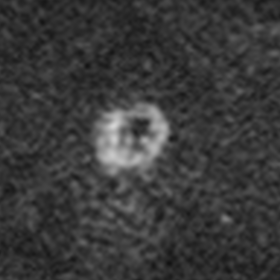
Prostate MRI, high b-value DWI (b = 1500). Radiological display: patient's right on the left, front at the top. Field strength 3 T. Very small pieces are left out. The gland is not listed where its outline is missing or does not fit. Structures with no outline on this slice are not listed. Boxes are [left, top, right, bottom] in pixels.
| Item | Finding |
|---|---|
| Prostate gland | box [88, 104, 172, 186] |
| Lesion | none outlined |